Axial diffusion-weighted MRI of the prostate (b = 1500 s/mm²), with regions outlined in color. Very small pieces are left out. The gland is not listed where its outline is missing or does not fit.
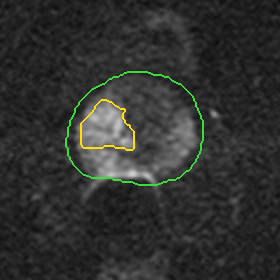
- Outlined in green: the prostate.
- Yellow: a lesion in the right side of the gland.
Relative to the tissue around it, the lesion is markedly hyperintense.